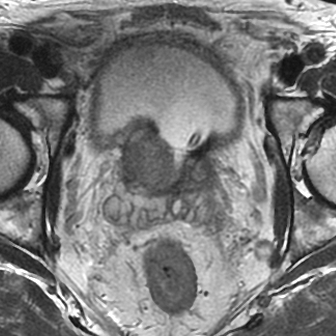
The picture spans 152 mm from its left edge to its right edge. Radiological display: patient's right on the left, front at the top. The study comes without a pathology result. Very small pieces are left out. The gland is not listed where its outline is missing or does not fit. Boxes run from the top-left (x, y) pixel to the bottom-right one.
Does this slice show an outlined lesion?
No.
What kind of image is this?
Prostate MRI, axial T2-weighted image.
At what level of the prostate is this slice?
Base.
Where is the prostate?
Box (122, 128) to (217, 200).